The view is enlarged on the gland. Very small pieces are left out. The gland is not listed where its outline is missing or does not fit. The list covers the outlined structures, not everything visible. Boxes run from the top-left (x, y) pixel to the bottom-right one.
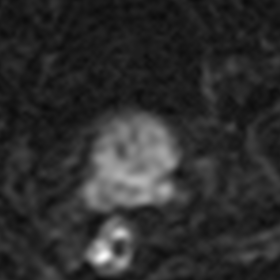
Findings: DWI of the prostate at b = 1500 s/mm², axial slice. Prostate gland: box (80, 107) to (186, 210). This slice has no outlined lesion.